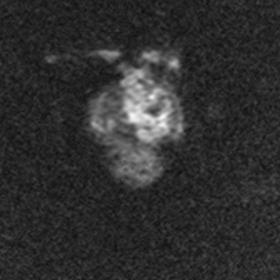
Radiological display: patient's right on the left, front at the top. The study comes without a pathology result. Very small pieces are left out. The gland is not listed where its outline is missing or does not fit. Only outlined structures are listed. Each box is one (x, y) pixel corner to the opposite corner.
Findings: Axial diffusion-weighted MRI of the prostate (b = 1500 s/mm²). Prostate gland: box (77, 59) to (195, 147). The lesion lies in the left side of the gland, crossing the midline: box (120, 70) to (180, 140). It takes up about 40% of the gland's cross-section. Relative to the tissue around it, it is markedly hyperintense.